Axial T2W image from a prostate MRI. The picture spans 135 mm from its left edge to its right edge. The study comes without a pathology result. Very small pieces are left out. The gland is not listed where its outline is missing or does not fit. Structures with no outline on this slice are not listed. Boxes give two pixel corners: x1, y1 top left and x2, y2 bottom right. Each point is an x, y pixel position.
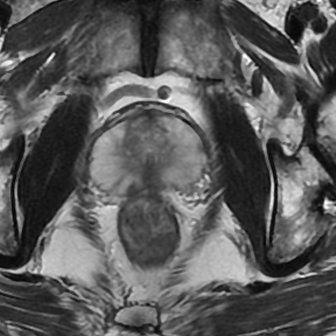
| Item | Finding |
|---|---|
| Level | mid-gland |
| Prostate | box x1=85 y1=102 x2=209 y2=198 |
| Central gland | (149, 149) |
| Periprostatic adipose tissue | (123, 89); anterior to the gland; 11 mm thick in the anterior midline |
| Lesion | none outlined |